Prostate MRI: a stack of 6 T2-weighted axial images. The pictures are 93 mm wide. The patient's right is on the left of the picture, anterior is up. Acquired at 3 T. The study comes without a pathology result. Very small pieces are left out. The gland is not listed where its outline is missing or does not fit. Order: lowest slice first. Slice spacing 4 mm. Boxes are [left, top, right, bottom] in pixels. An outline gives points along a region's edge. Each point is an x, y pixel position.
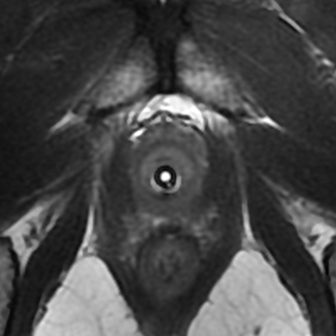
Picture 1, apex. The central gland is at box [134, 137, 200, 202].
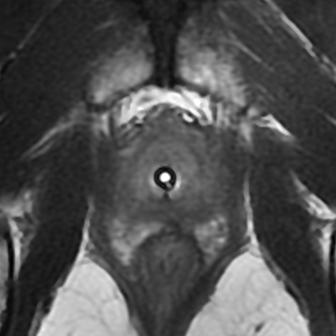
Picture 2, apex. The central gland is at box [134, 130, 205, 210]. The lesion (right posterior peripheral zone): box [110, 151, 140, 215].
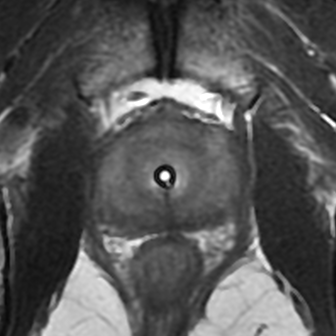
Picture 3, mid-gland. Central gland: box [120, 129, 213, 208]. The lesion is in the right peripheral zone, at box [93, 137, 144, 229].
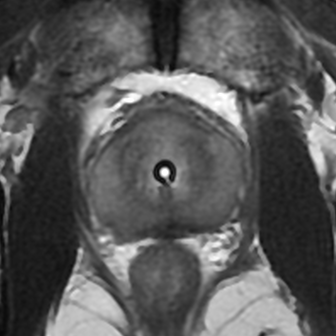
Picture 4, mid-gland. Central gland: box [120, 129, 212, 215]. The lesion is in the right peripheral zone, at outline 111,134 117,141 115,171 120,190 133,208 145,212 139,227 127,232 109,229 91,201 91,168 100,142.
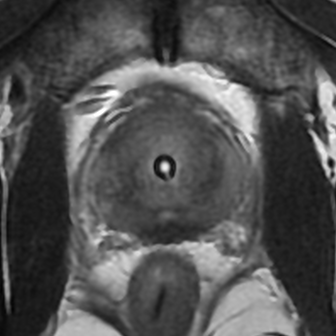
Picture 5, base. Central gland: box [108, 98, 229, 215]. The lesion (right posterior gland): outline 101,147 107,151 108,168 114,181 151,211 155,217 151,237 122,234 93,210 87,180 91,165.
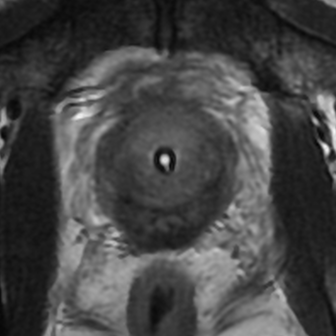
Picture 6, base. Position of the central gland: box [105, 107, 227, 214].
{"gland": "51 x 45 x 24 mm (transverse x anteroposterior x craniocaudal), about 31 mL", "lesion": "right posterior peripheral zone, apex to base; pictures 2 to 5, about 3.1 mL", "periprostatic adipose tissue": "about 14 mL outlined, 0.5 times the gland's volume"}